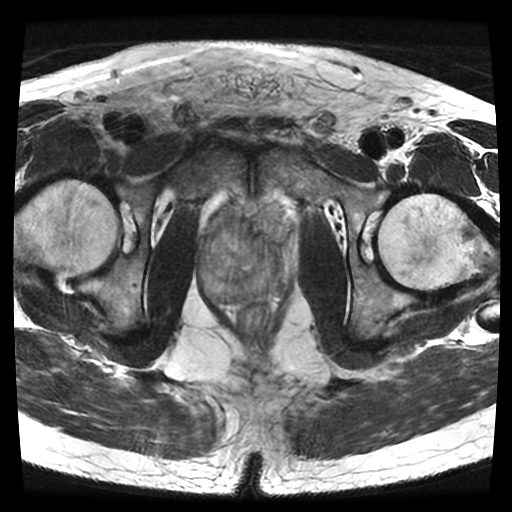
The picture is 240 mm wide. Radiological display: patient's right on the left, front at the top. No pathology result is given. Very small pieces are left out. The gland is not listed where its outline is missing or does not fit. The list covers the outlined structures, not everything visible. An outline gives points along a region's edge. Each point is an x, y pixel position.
Axial T2-weighted MRI of the prostate. The prostate is at outline 229,197 243,203 277,198 294,215 300,248 293,289 283,301 233,307 202,295 196,275 199,224 211,208. Periprostatic adipose tissue: outline 231,178 241,181 244,184 244,189 247,193 252,193 265,188 285,188 291,190 303,206 301,226 296,225 288,208 276,199 266,199 254,204 242,204 237,198 230,198 218,204 208,212 200,213 200,207 209,191 219,183. It lies anterior to the gland. In the midline the fat in front of the gland is 5 mm thick. The lesion is in the anterior gland on both sides of the midline, at outline 228,203 247,208 279,204 294,227 292,240 280,246 208,231 211,212. Size on this slice: 42 x 20 mm. It takes up about 30% of the gland's cross-section. The gland measures 48 mm transverse by 51 mm anteroposterior on this slice.